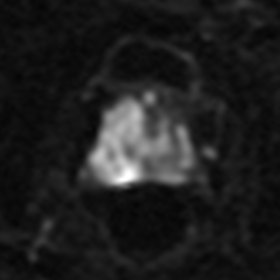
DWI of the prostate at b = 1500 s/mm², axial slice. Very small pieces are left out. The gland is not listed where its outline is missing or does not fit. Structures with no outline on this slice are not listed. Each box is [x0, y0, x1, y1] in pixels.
{"prostate gland": "box [76, 90, 209, 196]", "lesion": "right side of the gland; box [90, 100, 151, 189]; about 40% of the gland's cross-section; markedly hyperintense to the adjacent tissue"}